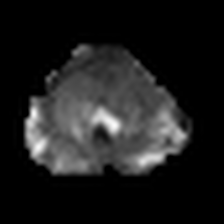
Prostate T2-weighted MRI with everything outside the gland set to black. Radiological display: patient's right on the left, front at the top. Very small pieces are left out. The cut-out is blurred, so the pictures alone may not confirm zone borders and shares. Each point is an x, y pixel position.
Picture 1. Peripheral zone (PZ): (173, 128).
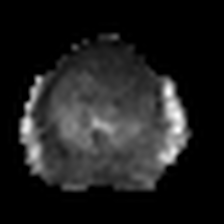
Picture 2. Position of the peripheral zone (PZ): (55, 169).
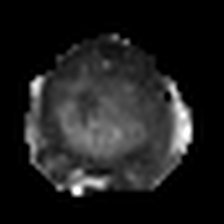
Picture 3. The peripheral zone (PZ) is at (57, 168).
- About 65% of the outlined gland is central gland.